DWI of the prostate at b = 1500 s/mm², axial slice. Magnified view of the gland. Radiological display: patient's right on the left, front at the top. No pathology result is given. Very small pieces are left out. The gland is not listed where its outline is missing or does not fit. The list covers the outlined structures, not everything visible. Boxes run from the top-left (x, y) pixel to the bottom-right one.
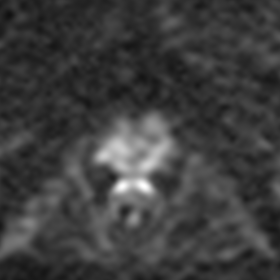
Prostate gland: box (86, 101) to (187, 184). This slice has no outlined lesion.